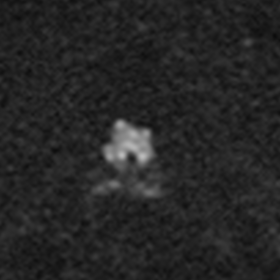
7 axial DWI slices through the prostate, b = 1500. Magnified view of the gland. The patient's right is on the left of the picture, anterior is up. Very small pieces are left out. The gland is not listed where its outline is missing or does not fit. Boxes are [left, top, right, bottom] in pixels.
Picture 1. Prostate: box [86, 105, 183, 204]. Lesion 1 (right side of the gland, crossing the midline): box [97, 116, 155, 165].
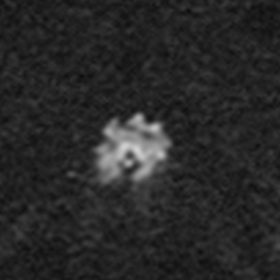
Picture 2. Prostate: box [86, 94, 185, 190]. Lesion 1 lies in the gland on both sides of the midline: box [100, 102, 174, 168].
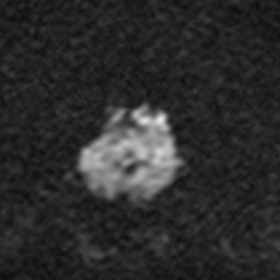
Picture 3. Position of the prostate: box [65, 91, 194, 212]. Lesion 1 is in the left side of the gland, at box [128, 100, 180, 174]. Lesion 2 is in the right posterior gland, at box [78, 146, 128, 201].
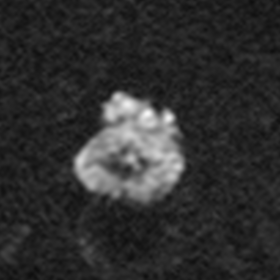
Picture 4. Prostate: box [67, 75, 191, 215]. Lesion 1 lies in the left anterior gland, crossing the midline: box [97, 83, 183, 154].
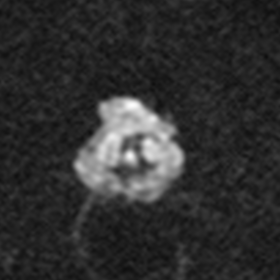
Picture 5. Prostate: box [70, 91, 191, 209]. Lesion 1 lies in the gland on both sides of the midline: box [100, 105, 177, 165].
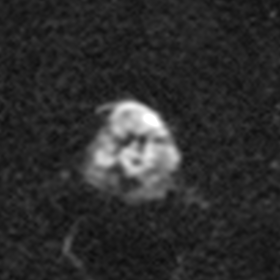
Picture 6. Prostate: box [73, 97, 185, 201]. Lesion 1 (anterior gland on both sides of the midline): box [95, 105, 169, 168].
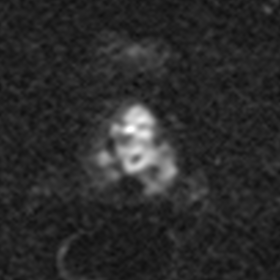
Picture 7. Position of the prostate: box [70, 91, 185, 204]. Lesion 1 lies in the left side of the gland, crossing the midline: box [111, 100, 166, 168].
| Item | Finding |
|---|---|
| Gland | largest cross-section on picture 4 |
| Lesion 1 | gland on both sides of the midline; pictures 1 to 7, largest on picture 4; hyperintense to the adjacent tissue on picture 4 |
| Lesion 2 | right posterior gland; picture 3 |